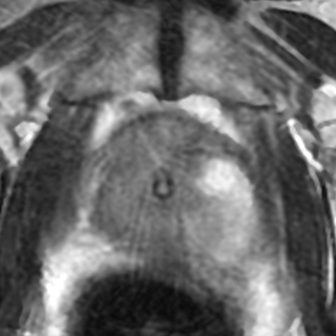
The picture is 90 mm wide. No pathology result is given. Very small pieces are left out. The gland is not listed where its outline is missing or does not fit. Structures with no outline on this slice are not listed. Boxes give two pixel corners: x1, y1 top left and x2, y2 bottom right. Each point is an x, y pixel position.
Prostate MRI, axial T2-weighted image. Prostate: box x1=84 y1=121 x2=273 y2=279. The periprostatic adipose tissue is at (198, 107). It is outlined anterior to the prostate. In the midline the fat in front of the gland is 6 mm thick. Its area is about 0.2 times that of the gland on this slice. The lesion is in the right side of the gland, at (124, 188). Size on this slice: 24 x 13 mm.